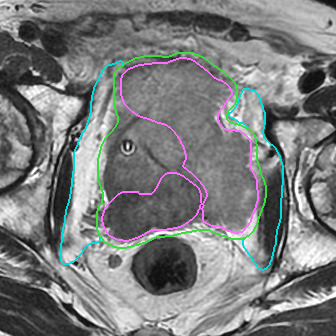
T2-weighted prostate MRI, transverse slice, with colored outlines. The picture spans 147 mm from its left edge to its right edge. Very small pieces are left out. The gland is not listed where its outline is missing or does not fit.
- Outlined in cyan: the periprostatic adipose tissue.
- Green: the prostate.
- The magenta line outlines a lesion in the gland on both sides of the midline.